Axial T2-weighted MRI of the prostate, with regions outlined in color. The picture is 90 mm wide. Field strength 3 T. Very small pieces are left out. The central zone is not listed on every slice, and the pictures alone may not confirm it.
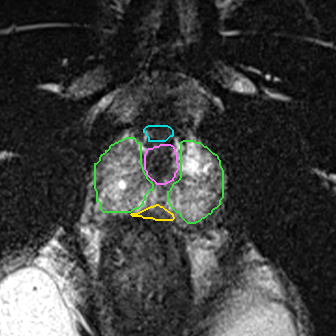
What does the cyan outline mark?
The anterior fibromuscular stroma (AFMS).
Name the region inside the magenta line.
The transition zone (TZ).
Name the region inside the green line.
The peripheral zone.
The gland measures 35 mm transverse by 26 mm anteroposterior on this slice. The peripheral zone has higher T2 signal than the transition zone.